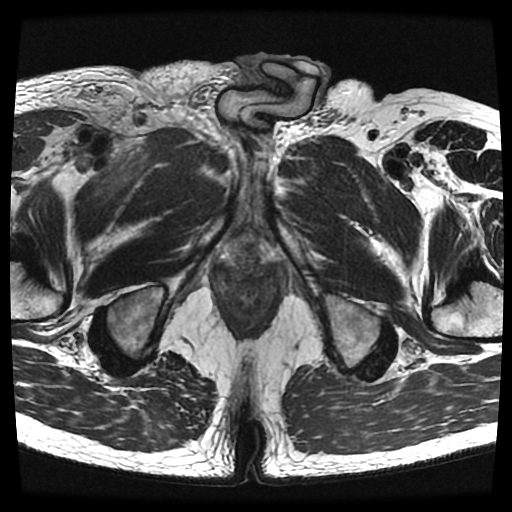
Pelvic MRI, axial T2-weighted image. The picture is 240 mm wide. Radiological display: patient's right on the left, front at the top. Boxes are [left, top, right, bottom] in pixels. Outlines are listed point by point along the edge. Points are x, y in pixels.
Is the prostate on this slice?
The prostate is not on this slice. The slice is inferior to the prostate apex.